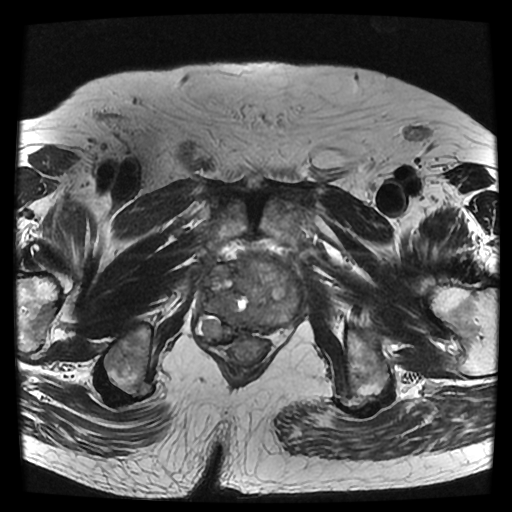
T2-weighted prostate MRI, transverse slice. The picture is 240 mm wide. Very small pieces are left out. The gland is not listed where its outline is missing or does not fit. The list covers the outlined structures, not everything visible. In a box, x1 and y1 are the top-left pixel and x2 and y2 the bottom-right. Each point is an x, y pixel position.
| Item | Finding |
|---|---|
| Prostate gland | box x1=196 y1=250 x2=303 y2=341 |
| Periprostatic fat | (229, 250); anterior to the gland; 5 mm thick in the anterior midline |
| Lesion | right side of the gland, crossing the midline; box x1=197 y1=252 x2=266 y2=339; 44 x 31 mm; about 55% of the gland's cross-section |
| Gland size | 50 x 43 mm (transverse x anteroposterior) |